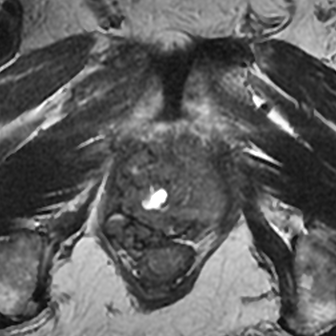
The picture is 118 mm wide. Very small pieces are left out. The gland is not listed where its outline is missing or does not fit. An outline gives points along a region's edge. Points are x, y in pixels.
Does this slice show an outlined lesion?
Yes, one.
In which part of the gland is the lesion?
In the right side of the gland.
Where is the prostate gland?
Outline (169, 139) (201, 150) (226, 180) (223, 223) (203, 237) (140, 248) (105, 237) (103, 223) (118, 207) (121, 165) (142, 146).
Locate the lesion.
Outline (150, 146) (161, 160) (161, 174) (156, 188) (145, 196) (143, 208) (163, 217) (165, 234) (152, 244) (130, 245) (111, 236) (106, 226) (121, 209) (121, 171).
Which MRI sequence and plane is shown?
Axial T2-weighted MRI of the prostate.